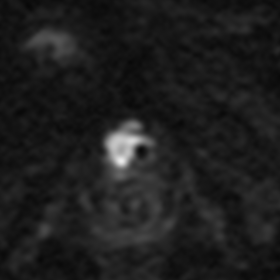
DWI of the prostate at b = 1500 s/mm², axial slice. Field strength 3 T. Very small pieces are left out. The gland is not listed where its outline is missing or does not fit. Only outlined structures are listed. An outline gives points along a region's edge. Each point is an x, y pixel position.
The prostate gland is at outline (126, 112) (141, 112) (159, 144) (159, 157) (137, 173) (115, 176) (101, 165) (101, 130). The lesion lies in the right side of the gland, crossing the midline: outline (117, 125) (139, 125) (145, 130) (142, 154) (127, 166) (112, 166) (108, 162) (105, 139). It occupies about 45% of the gland on this slice. It is markedly hyperintense to the adjacent prostate tissue.